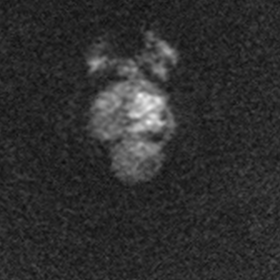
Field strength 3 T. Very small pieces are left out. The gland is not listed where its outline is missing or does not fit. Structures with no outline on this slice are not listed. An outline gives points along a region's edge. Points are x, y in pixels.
Prostate MRI, high b-value DWI (b = 1500). Position of the prostate gland: outline (129, 75) (147, 75) (170, 92) (182, 126) (182, 137) (178, 142) (165, 144) (158, 140) (130, 135) (120, 135) (110, 140) (93, 140) (83, 131) (80, 110) (85, 99) (107, 80). The lesion lies in the left side of the gland: outline (133, 89) (158, 89) (163, 92) (165, 104) (170, 109) (171, 137) (128, 130) (128, 96). It occupies about 35% of the gland on this slice. It is markedly hyperintense to the adjacent prostate tissue.